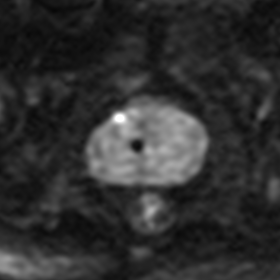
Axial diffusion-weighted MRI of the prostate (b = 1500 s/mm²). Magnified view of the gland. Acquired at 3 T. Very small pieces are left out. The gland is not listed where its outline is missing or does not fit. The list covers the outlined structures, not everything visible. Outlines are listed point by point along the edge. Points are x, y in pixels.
- Position of the prostate: outline (137, 89) (158, 89) (208, 116) (208, 168) (198, 178) (165, 188) (124, 188) (91, 178) (84, 164) (88, 128) (111, 105).
- This slice has no outlined lesion.